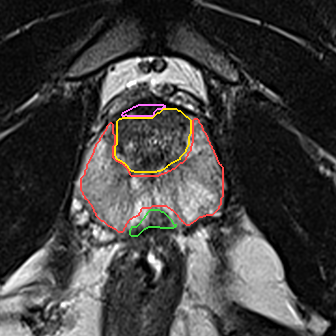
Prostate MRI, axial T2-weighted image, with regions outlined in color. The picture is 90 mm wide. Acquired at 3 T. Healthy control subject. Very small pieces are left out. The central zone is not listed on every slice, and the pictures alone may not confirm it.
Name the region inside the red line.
The peripheral zone.
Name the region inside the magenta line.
The anterior fibromuscular stroma.
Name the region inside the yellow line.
The transition zone.
On this slice the prostate is 39 mm wide and 36 mm front to back. The transition zone makes up about 30% of the gland's cross-section. The peripheral zone is hyperintense to the transition zone.